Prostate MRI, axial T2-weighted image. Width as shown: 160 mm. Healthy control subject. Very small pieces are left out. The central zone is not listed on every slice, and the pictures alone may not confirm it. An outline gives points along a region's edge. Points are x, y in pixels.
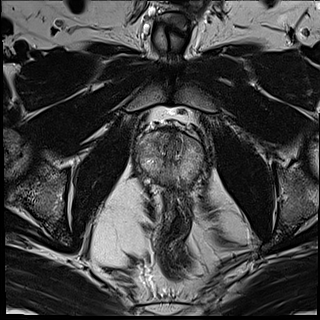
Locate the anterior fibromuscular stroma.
Outline 165,129 178,129 182,132 182,135 170,135 166,132 160,131.
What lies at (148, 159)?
The peripheral zone (PZ).
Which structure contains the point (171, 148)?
The transition zone (TZ).